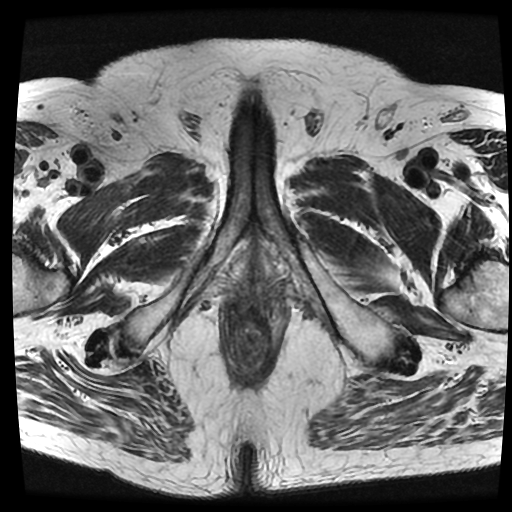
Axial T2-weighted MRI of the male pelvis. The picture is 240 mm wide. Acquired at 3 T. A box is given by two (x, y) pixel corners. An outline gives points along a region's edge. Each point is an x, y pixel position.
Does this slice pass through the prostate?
No. The slice lies below the apex of the gland.